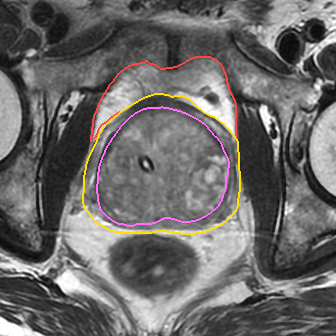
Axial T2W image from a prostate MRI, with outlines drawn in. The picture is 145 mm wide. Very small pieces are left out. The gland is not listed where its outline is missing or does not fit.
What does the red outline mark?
The periprostatic fat.
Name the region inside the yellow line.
The prostate.
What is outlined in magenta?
The central gland.